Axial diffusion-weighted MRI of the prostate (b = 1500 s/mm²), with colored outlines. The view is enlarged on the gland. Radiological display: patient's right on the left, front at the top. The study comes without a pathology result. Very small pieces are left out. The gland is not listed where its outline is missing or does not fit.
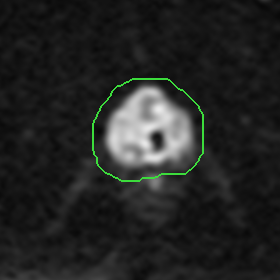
Outlined in green: the prostate.